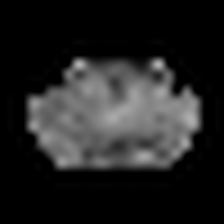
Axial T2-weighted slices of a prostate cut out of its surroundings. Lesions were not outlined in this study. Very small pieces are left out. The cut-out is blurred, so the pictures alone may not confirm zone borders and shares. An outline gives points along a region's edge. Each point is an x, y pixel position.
Picture 1. The peripheral zone is at outline 50,90 58,121 100,150 159,149 186,90 199,99 200,125 190,147 170,167 62,168 39,148 28,124 29,100.
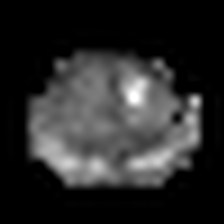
Picture 2. Position of the peripheral zone: outline 32,96 45,100 48,120 76,148 108,159 150,149 180,120 183,100 196,96 199,147 187,167 159,186 70,186 29,155.
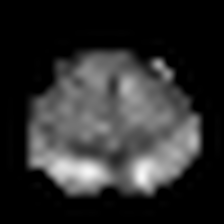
Picture 3. The peripheral zone is at outline 37,96 54,100 56,127 74,150 150,149 171,129 186,99 200,121 199,156 170,185 150,195 123,195 115,188 69,195 29,164 28,105.
Summary: The central gland accounts for about 60% of the outlined gland volume. The peripheral zone accounts for about 40% of the outlined gland volume.